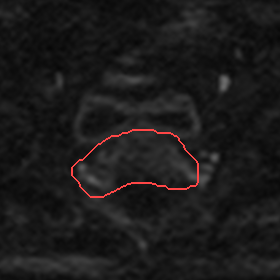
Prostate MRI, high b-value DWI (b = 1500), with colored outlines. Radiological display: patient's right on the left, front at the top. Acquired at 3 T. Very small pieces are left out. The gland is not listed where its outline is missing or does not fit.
Red: the prostate.